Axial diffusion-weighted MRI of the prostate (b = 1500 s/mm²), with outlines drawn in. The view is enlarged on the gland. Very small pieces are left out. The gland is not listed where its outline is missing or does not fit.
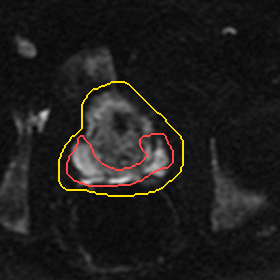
{"yellow": "prostate gland", "red": "a lesion in the posterior gland on both sides of the midline"}